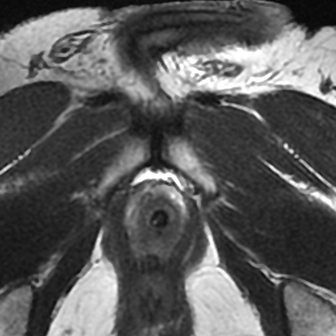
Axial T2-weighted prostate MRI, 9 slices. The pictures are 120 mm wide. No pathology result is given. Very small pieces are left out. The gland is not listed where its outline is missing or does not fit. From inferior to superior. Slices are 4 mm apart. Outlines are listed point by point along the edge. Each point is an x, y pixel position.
Picture 1, apex. Position of the central gland: outline 158,196 180,205 180,224 169,235 150,235 141,227 144,206.
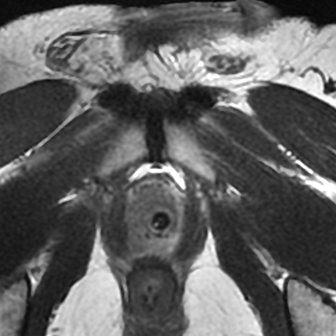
Picture 2, apex. Central gland: outline 157,206 176,213 177,224 173,235 155,235 148,227 148,217. The lesion is in the anterior gland on both sides of the midline, at outline 153,180 167,181 174,188 176,204 164,206 159,203 152,208 143,222 130,223 126,218 126,210 131,194 139,185.
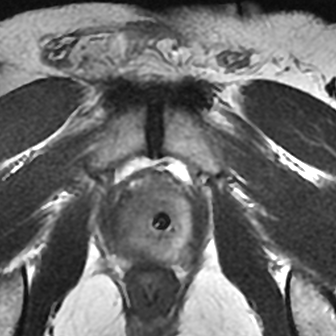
Picture 3, apex. The central gland is at outline 158,194 174,199 182,212 181,234 170,243 158,243 142,233 148,202. The lesion lies in the right side of the gland: outline 124,189 144,200 144,214 129,241 116,244 112,215.
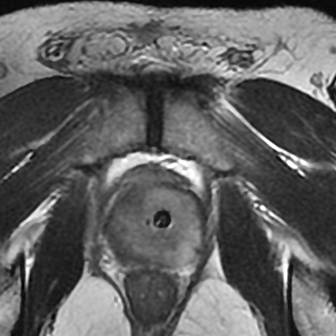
Picture 4, mid-gland. Central gland: outline 162,181 175,184 187,202 186,232 173,241 145,226 146,193. The lesion (right peripheral zone): outline 130,185 143,189 144,230 163,245 160,258 149,263 122,260 106,241 105,220 111,201.
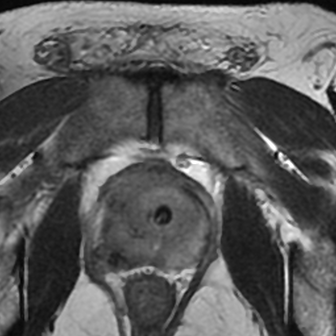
Picture 5, mid-gland. Position of the central gland: outline 160,171 178,176 202,210 201,228 185,248 165,246 129,220 131,199. The lesion (right posterior peripheral zone): outline 114,197 124,200 125,224 154,240 161,257 147,269 97,277 90,273 86,251 101,235 103,207.
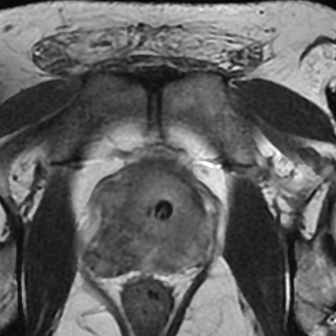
Picture 6, mid-gland. Position of the central gland: outline 153,161 177,169 205,202 203,227 183,248 167,248 126,213 131,183. The lesion is in the right posterior peripheral zone, at outline 112,208 149,232 154,248 126,274 102,278 81,262 81,249.
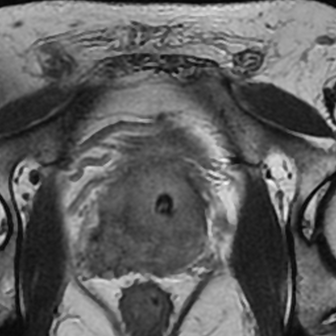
Picture 7, base. The lesion is in the prostate region, mostly right of the midline, at outline 124,176 135,178 131,228 175,238 184,247 184,261 171,276 103,280 82,262 97,198 108,182.
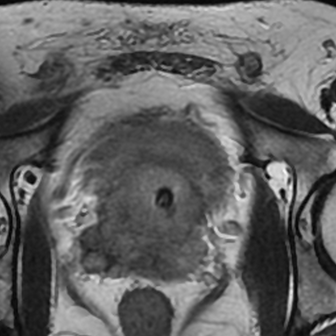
Picture 8, base. The lesion is in the right side of the gland, crossing the midline, at outline 118,186 127,191 132,219 165,241 167,274 162,282 96,281 87,278 78,266 77,231 93,219 101,198.
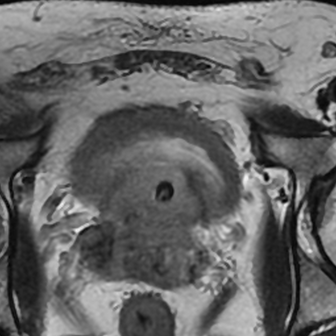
Picture 9. The lesion (prostate region, mostly right of the midline, in 2 parts on this slice): outline 98,219 120,224 119,252 109,274 86,278 73,266 69,247 83,226; outline 133,240 168,250 178,269 176,287 146,290 122,278 120,254.
Prostate: 52 mm transverse, 52 mm anteroposterior, 36 mm craniocaudal; outlined volume about 48 mL. The lesion is in the right side of the gland, crossing the midline, on pictures 2 to 9, about 14 mL. The outlined periprostatic fat has a volume of about 17 mL, 0.4 times that of the gland.